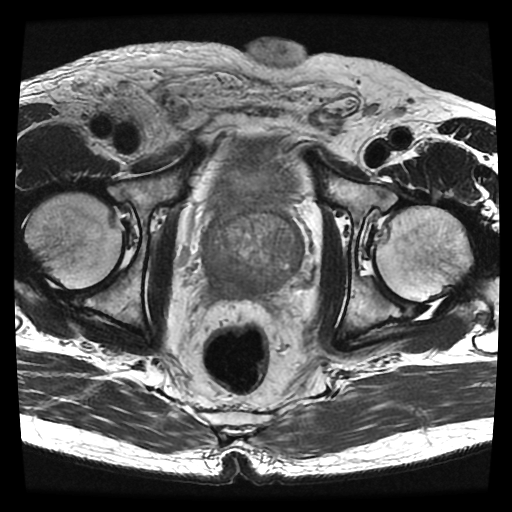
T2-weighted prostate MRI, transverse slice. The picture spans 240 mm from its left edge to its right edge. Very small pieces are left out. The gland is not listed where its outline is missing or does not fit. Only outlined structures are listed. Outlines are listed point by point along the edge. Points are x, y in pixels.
- Prostate gland: outline 246,209 278,209 294,216 305,246 300,269 284,287 248,306 219,302 207,307 201,301 202,234 211,218.
- Periprostatic fat, in 2 parts: outline 217,148 220,166 204,212 198,243 198,257 203,269 198,308 187,339 174,352 169,343 168,322 176,291 174,257 181,222 196,169; outline 304,164 312,171 315,197 322,217 322,257 313,288 278,302 298,275 305,248 291,207 298,194 300,166. It is outlined on both sides of the prostate.
- The lesion lies in the right side of the gland: outline 214,228 221,233 233,258 260,280 260,294 238,300 218,297 208,301 210,272 206,244. It measures 37 x 25 mm. It takes up about 30% of the gland's cross-section. It is mildly hypointense to the adjacent prostate tissue.